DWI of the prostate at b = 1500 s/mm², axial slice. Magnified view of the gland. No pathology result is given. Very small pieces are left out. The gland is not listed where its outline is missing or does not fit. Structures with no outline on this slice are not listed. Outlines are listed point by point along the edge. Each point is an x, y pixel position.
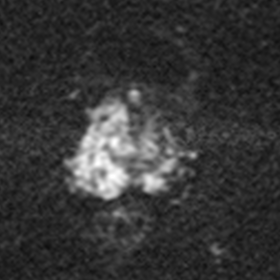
Position of the prostate gland: outline 106,83 149,88 165,109 174,133 198,153 198,169 169,192 156,197 133,197 111,210 92,210 72,201 65,183 65,155 76,139 94,88. The lesion (right side of the gland): outline 102,94 118,97 134,113 127,135 136,146 136,156 121,161 129,175 129,185 125,194 113,203 86,201 72,188 72,157 87,131 96,99. It takes up about 45% of the gland's cross-section. It is markedly hyperintense to the adjacent prostate tissue.